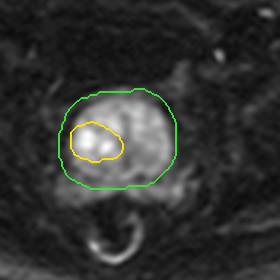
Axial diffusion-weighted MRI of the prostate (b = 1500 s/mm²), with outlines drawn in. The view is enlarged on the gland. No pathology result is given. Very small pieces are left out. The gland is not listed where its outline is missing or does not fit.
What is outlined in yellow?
A lesion in the right side of the gland.
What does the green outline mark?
The prostate gland.